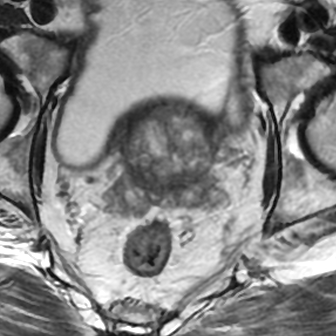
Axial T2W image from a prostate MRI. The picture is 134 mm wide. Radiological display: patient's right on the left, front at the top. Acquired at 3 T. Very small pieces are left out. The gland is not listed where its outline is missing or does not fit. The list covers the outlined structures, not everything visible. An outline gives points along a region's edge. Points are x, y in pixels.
{"level": "base", "prostate": "outline (158, 100) (197, 110) (217, 146) (208, 174) (165, 198) (133, 189) (119, 165) (123, 128)", "lesion": "none outlined"}